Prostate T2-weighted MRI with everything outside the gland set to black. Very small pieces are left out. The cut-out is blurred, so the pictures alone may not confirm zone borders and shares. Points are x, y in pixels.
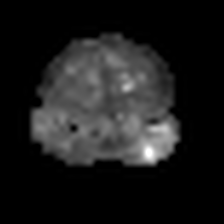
Picture 1. Position of the central gland: (110, 86).
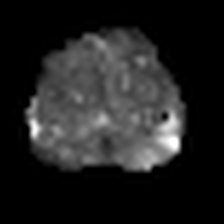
Picture 2. The central gland is at (105, 88).
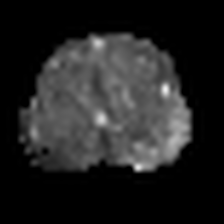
Picture 3. The central gland is at (108, 95).
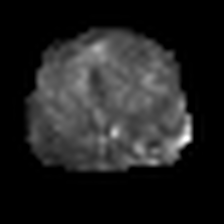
Picture 4. The central gland is at (110, 90).
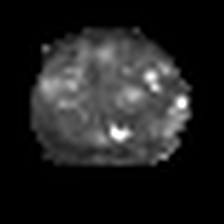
Picture 5. Central gland: (113, 89).
Summary: The central gland accounts for about 75% of the outlined gland volume.